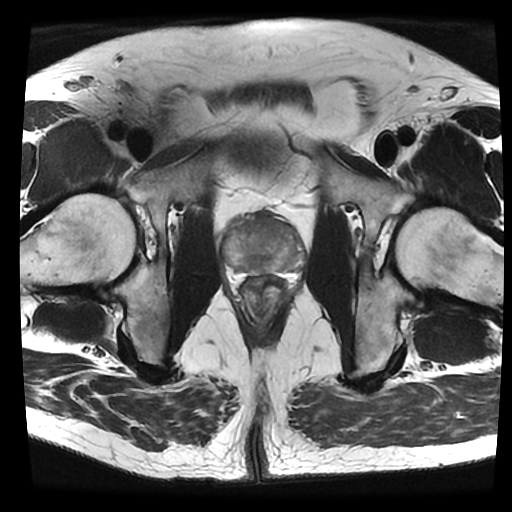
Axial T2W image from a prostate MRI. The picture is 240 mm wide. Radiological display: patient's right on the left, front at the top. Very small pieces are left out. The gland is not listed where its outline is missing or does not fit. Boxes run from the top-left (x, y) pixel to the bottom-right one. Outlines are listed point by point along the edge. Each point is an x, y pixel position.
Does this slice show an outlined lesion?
Yes, two separate areas.
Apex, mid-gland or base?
Mid-gland.
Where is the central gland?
Box (246, 234) to (281, 255).
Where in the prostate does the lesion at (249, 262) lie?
In the right posterior peripheral zone.
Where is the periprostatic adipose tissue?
Outline 296,166 310,167 319,176 311,249 293,216 275,208 240,210 214,232 215,193 225,170 241,169 264,179 272,179 280,178.
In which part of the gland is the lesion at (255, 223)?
In the anterior gland on both sides of the midline.
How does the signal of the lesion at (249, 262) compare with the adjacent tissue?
Mildly hypointense.